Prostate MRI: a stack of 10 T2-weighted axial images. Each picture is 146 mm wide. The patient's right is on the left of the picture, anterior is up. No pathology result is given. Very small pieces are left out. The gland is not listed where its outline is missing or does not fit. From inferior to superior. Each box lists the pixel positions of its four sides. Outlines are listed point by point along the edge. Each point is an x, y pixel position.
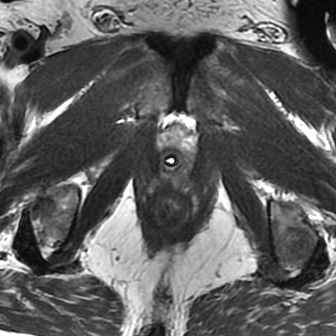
Picture 1, apex. Prostate gland: box left=153, top=123, right=201, bottom=183.
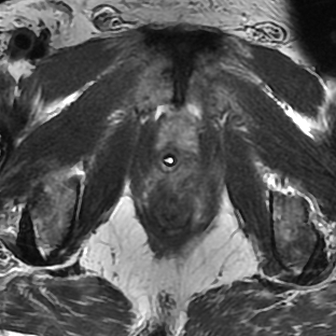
Picture 2, apex. The prostate gland is at box left=150, top=111, right=206, bottom=181.
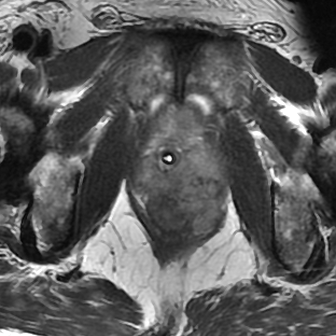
Picture 3, apex. Prostate gland: box left=129, top=109, right=230, bottom=242. Lesion 1 is in the left posterior gland, crossing the midline, at outline (145, 161) (164, 174) (184, 179) (213, 179) (221, 185) (223, 210) (205, 235) (195, 230) (187, 207) (170, 188) (163, 187) (150, 193) (142, 186) (137, 170).
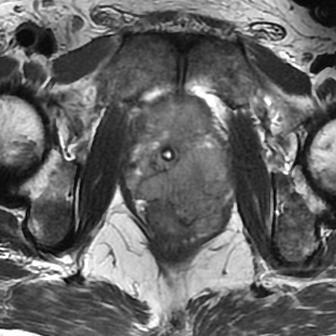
Picture 4, mid-gland. Prostate gland: box left=126, top=95, right=239, bottom=242. Lesion 1 (left posterior gland, crossing the midline): outline (186, 153) (198, 155) (216, 186) (230, 184) (233, 190) (232, 211) (212, 236) (200, 235) (183, 221) (168, 200) (144, 202) (136, 196) (139, 181) (161, 173).
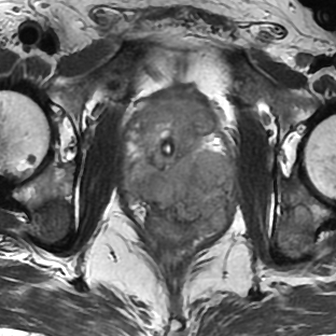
Picture 5, mid-gland. The prostate gland is at box left=120, top=85, right=240, bottom=244. Lesion 1 lies in the posterior peripheral zone on both sides of the midline: box left=127, top=146, right=233, bottom=235.
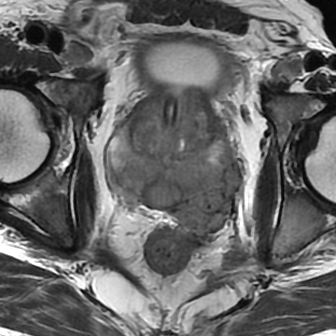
Picture 6, mid-gland. The prostate gland is at box left=101, top=90, right=246, bottom=240. Lesion 2 lies in the gland on both sides of the midline: box left=110, top=125, right=241, bottom=232.
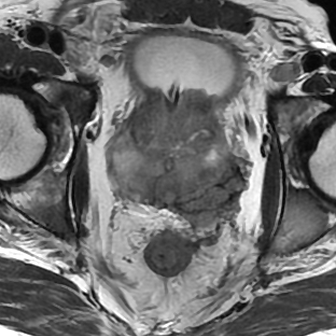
Picture 7, mid-gland. Position of the prostate gland: box left=108, top=92, right=246, bottom=239. Lesion 2 (left posterior peripheral zone): box left=153, top=143, right=242, bottom=231.
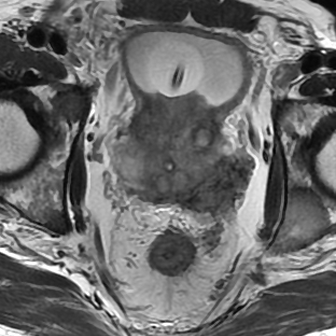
Picture 8, base. Position of the prostate gland: box left=104, top=98, right=263, bottom=224. Lesion 2 lies in the prostate region, mostly left of the midline: box left=144, top=147, right=258, bottom=215.
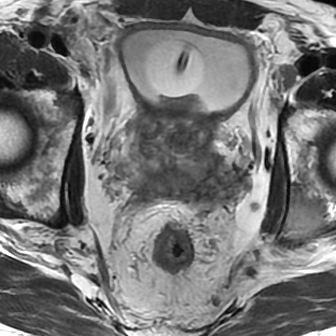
Picture 9, base. Prostate gland: box left=117, top=111, right=256, bottom=209. Lesion 2 lies in the gland on both sides of the midline: box left=144, top=123, right=249, bottom=207.
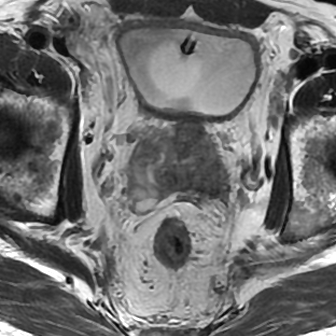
Picture 10, base. Prostate gland: box left=125, top=120, right=239, bottom=214. Lesion 2 lies in the left side of the gland, crossing the midline: box left=156, top=127, right=230, bottom=201.
Prostate: 63 mm transverse, 65 mm anteroposterior, 48 mm craniocaudal; outlined volume about 79 mL. Lesion 1: left posterior gland, crossing the midline, apex to mid-gland, outlined on pictures 3 to 5, largest on picture 5 (48 x 37 mm), about 10 mL. Lesion 2: left side of the gland, crossing the midline, mid-gland to base, outlined on pictures 6 to 10, largest on picture 6 (60 x 43 mm), about 22 mL. Outlined periprostatic adipose tissue: about 23 mL, or 0.3 times the gland's volume.